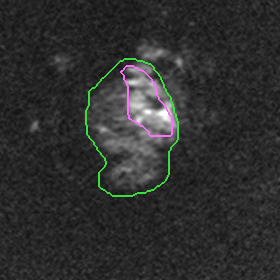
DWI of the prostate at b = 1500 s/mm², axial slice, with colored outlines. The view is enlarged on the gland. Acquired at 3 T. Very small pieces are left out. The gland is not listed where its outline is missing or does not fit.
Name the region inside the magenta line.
A lesion in the left anterior gland.
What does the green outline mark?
The prostate.
The lesion is markedly hyperintense to the adjacent prostate tissue.